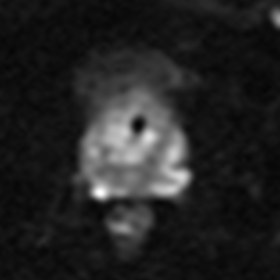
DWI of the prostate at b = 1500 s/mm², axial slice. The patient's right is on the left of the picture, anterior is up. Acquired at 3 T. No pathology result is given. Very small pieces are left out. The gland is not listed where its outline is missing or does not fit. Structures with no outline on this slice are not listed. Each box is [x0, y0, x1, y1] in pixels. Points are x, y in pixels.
Findings: Prostate: box [74, 82, 196, 208]. The lesion (left posterior gland): (168, 182). It is hyperintense to the adjacent prostate tissue.